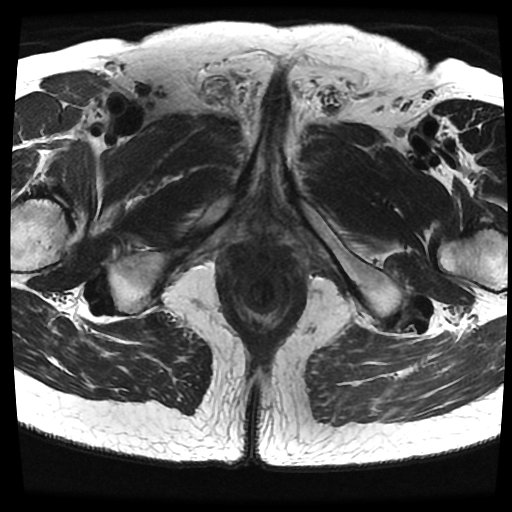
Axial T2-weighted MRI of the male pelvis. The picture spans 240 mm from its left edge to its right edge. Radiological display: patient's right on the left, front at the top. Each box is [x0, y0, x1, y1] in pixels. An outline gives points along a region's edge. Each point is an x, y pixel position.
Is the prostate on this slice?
No. The slice is inferior to the prostate apex.